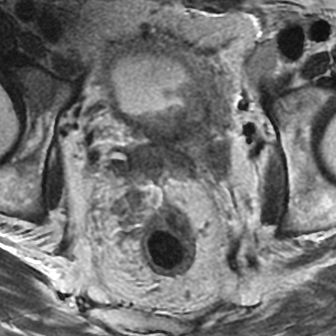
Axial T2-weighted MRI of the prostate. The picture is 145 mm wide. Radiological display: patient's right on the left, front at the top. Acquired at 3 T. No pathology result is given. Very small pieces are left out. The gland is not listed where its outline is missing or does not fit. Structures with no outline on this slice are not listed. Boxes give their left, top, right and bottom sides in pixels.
{"lesion": "prostate region, across the midline, in 3 parts on this slice; box left=127, top=143, right=195, bottom=181; box left=143, top=95, right=210, bottom=141; box left=206, top=133, right=233, bottom=184"}